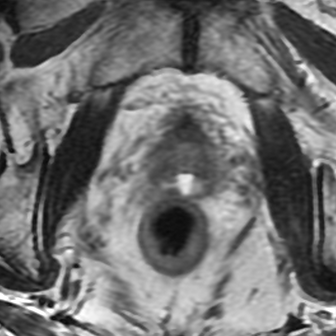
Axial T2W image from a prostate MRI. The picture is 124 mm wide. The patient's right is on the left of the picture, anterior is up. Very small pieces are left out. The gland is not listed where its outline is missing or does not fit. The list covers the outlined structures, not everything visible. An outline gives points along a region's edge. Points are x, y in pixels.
- Position of the prostate gland: outline 185,118 206,126 226,163 226,181 205,198 165,198 145,179 147,149 168,122.
- The periprostatic fat is at outline 155,66 218,71 235,81 255,110 259,161 226,160 202,123 173,120 146,151 139,172 123,185 100,190 91,173 101,139 128,85. It is outlined anterior to and on both sides of the prostate.
- The lesion lies in the anterior gland on both sides of the midline: outline 172,124 194,124 201,127 208,134 209,146 195,147 169,141 166,139 166,130. It measures 17 x 8 mm. It is hypointense to the adjacent prostate tissue.